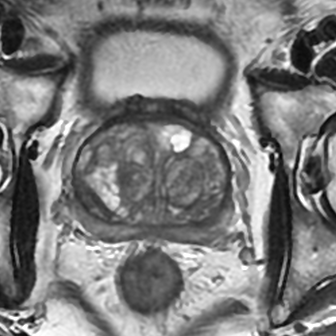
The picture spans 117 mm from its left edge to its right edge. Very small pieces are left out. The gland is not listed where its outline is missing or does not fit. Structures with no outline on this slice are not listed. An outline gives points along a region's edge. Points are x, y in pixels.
Axial T2-weighted MRI of the prostate. Position of the prostate: outline (152, 98) (196, 107) (236, 138) (235, 219) (219, 247) (101, 243) (65, 205) (64, 149) (77, 127) (126, 100). Central gland: outline (143, 111) (200, 122) (227, 148) (228, 195) (214, 221) (139, 229) (81, 212) (72, 191) (77, 145) (98, 125). This slice has no outlined lesion. On this slice the prostate is 60 mm wide and 52 mm front to back. The central gland makes up about 70% of the gland's cross-section.